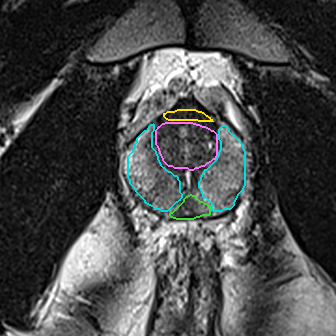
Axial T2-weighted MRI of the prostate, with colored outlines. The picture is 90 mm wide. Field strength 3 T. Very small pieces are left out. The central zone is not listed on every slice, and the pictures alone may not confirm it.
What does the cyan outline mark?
The peripheral zone.
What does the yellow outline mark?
The anterior fibromuscular stroma (AFMS).
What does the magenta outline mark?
The transition zone (TZ).